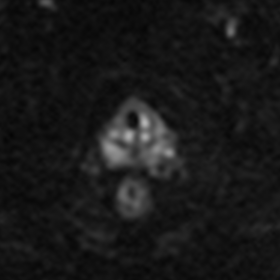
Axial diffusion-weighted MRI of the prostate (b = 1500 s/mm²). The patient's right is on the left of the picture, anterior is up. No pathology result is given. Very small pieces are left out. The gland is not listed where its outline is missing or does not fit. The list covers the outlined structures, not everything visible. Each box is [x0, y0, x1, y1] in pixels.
Findings: Position of the prostate gland: box [84, 89, 186, 184]. No lesion is outlined on this slice.